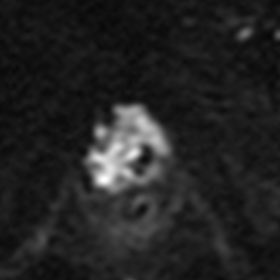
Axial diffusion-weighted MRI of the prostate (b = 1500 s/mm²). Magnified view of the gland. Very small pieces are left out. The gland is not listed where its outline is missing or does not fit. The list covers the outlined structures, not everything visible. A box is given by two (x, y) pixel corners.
Findings: The prostate is at box (80, 94)-(176, 200). The lesion is in the gland on both sides of the midline, at box (91, 101)-(169, 190). It takes up about 55% of the gland's cross-section.